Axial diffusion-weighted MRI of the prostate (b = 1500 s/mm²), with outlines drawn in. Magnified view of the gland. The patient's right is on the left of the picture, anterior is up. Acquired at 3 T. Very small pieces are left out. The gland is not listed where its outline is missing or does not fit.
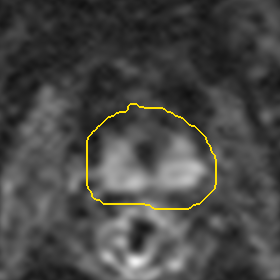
- Yellow: the prostate.